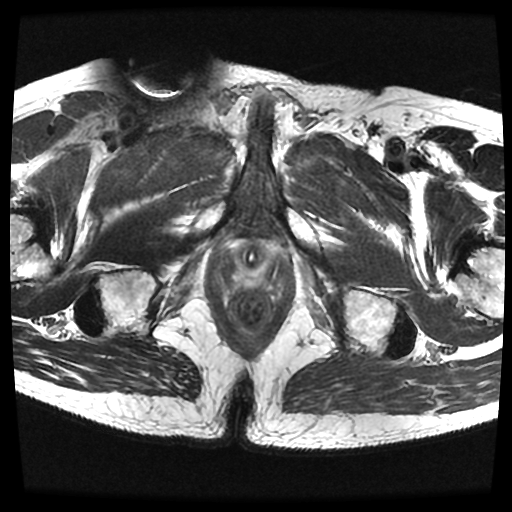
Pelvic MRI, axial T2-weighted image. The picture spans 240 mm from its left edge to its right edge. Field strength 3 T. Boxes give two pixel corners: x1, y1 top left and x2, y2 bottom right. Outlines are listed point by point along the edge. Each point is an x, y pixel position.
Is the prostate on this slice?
This slice does not pass through the prostate. The slice lies below the apex of the gland.